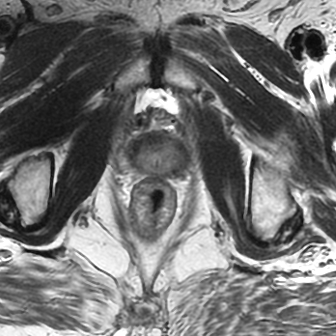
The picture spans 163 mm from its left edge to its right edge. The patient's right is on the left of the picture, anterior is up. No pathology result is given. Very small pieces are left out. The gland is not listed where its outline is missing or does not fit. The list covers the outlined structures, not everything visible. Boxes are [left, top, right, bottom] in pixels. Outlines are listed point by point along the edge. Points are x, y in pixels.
- Axial T2W image from a prostate MRI.
- Position of the prostate: box [124, 127, 190, 181].
- Position of the periprostatic adipose tissue: outline 141,82 170,89 182,104 185,126 155,118 142,118 131,125 130,101. It is outlined anterior to the prostate. Anterior midline fat thickness: 16 mm.
- This slice has no outlined lesion.